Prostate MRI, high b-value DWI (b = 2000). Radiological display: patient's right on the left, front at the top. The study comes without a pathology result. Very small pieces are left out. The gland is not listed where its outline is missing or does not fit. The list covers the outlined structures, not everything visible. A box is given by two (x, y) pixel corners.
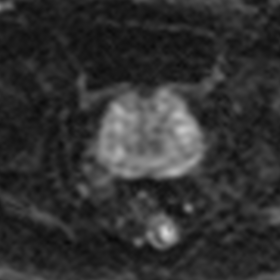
{"prostate": "box (93, 83)-(208, 182)", "lesion": "gland on both sides of the midline; box (102, 89)-(199, 176); about 55% of the gland's cross-section"}